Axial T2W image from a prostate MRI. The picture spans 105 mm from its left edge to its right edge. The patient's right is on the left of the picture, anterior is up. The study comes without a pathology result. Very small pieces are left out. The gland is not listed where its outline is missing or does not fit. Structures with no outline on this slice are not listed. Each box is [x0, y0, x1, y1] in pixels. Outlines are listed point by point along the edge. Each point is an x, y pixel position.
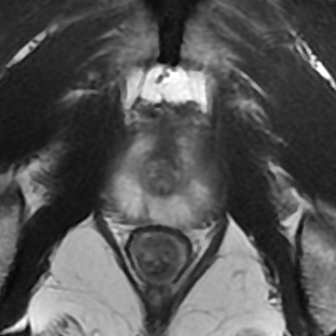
Findings: Prostate: box [105, 106, 227, 233]. Position of the central gland: box [143, 150, 182, 190]. Periprostatic adipose tissue: outline 173,54 190,57 215,70 217,98 212,111 202,111 197,106 151,103 127,107 119,93 119,78 125,69 137,61 148,62. It lies anterior to the gland. No lesion is outlined on this slice. The gland measures 38 mm transverse by 39 mm anteroposterior on this slice. The central gland makes up about 10% of the gland's cross-section.